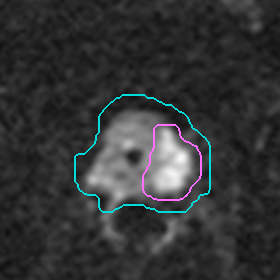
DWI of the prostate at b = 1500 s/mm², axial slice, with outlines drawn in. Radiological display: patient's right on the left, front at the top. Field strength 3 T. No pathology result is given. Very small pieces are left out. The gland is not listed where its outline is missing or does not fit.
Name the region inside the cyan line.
The prostate.
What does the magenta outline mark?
A lesion in the left side of the gland.
The lesion is hyperintense to the adjacent prostate tissue.